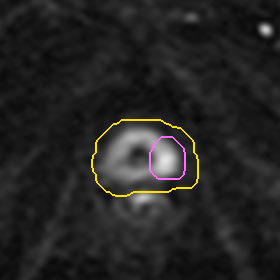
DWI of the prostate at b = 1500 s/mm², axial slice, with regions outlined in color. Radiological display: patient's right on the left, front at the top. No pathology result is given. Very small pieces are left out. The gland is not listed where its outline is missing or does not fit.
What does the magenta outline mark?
A lesion in the left side of the gland.
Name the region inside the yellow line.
The prostate.
Relative to the tissue around it, the lesion is hyperintense.